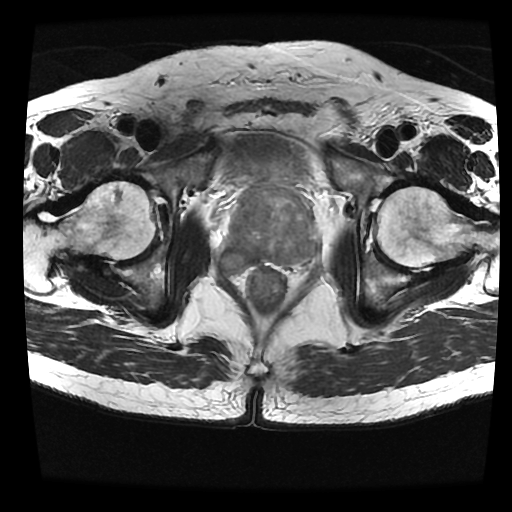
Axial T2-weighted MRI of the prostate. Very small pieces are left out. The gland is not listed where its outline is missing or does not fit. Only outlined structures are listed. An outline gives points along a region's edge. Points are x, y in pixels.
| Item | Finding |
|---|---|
| Level | mid-gland |
| Prostate gland | outline (260, 183) (287, 185) (306, 195) (326, 233) (325, 254) (292, 271) (265, 266) (237, 280) (222, 280) (213, 269) (213, 249) (225, 232) (233, 201) |
| Periprostatic fat | outline (219, 165) (235, 180) (247, 186) (230, 202) (226, 228) (211, 247) (209, 234) (196, 216) (196, 204); outline (321, 174) (346, 197) (345, 213) (348, 217) (344, 242) (341, 242) (330, 273) (325, 270) (328, 240) (322, 219) (311, 196) (302, 191); on both sides of the gland; 0.5 times the gland's area |
| Lesion 1 | right posterior gland; outline (237, 242) (257, 248) (258, 262) (239, 273) (220, 273) (220, 252); mildly hypointense to the adjacent tissue |
| Lesion 2 | right anterior gland; outline (259, 193) (271, 211) (264, 225) (251, 228) (248, 220) (241, 216) (241, 209) (251, 196) |
| Lesion 3 | left posterior gland; outline (308, 236) (318, 240) (320, 253) (314, 260) (301, 260) (296, 246) |